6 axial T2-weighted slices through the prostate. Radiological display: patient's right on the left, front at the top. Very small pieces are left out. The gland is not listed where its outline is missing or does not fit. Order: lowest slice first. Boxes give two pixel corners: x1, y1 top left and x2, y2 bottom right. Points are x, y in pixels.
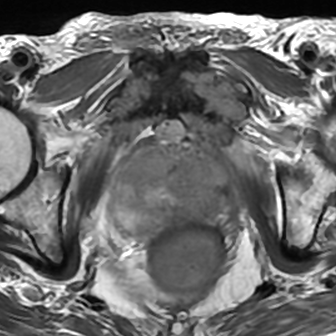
Picture 1, apex. The lesion (left side of the gland): box x1=162 y1=157 x2=230 y2=211.
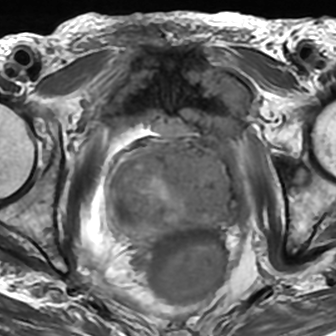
Picture 2, mid-gland. The lesion is in the left side of the gland, at box x1=165 y1=144 x2=231 y2=222.
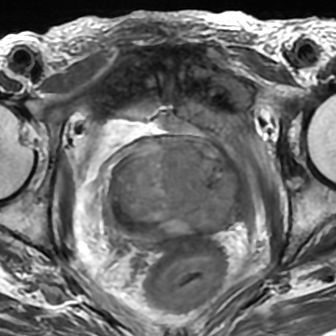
Picture 3, mid-gland. Position of the central gland: (142, 188). The lesion is in the left side of the gland, crossing the midline, at box x1=161 y1=137 x2=242 y2=234.
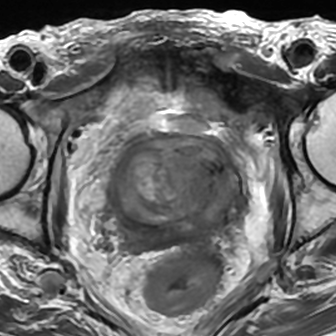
Picture 4, mid-gland. The lesion is in the left side of the gland, at box x1=162 y1=146 x2=240 y2=229.
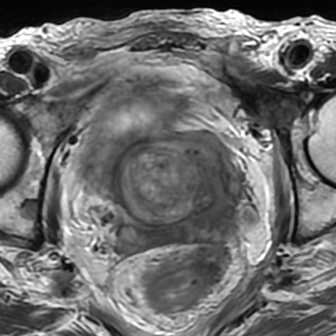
Picture 5, base. The prostate gland is at box x1=107 y1=131 x2=230 y2=222.
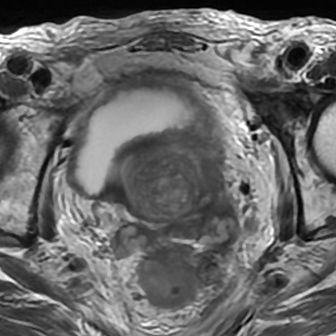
Picture 6, base. Position of the prostate gland: box x1=115 y1=131 x2=219 y2=229.
The lesion is in the left side of the gland, apex to mid-gland, on pictures 1 to 4, largest on picture 3; mildly hypointense to the adjacent tissue on picture 3.